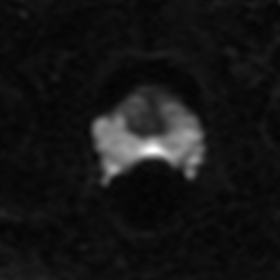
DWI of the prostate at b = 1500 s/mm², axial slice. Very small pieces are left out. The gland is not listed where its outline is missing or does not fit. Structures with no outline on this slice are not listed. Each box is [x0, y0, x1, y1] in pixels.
Prostate gland: box [81, 80, 212, 191]. The lesion (gland on both sides of the midline): box [91, 93, 202, 179]. It takes up about 60% of the gland's cross-section.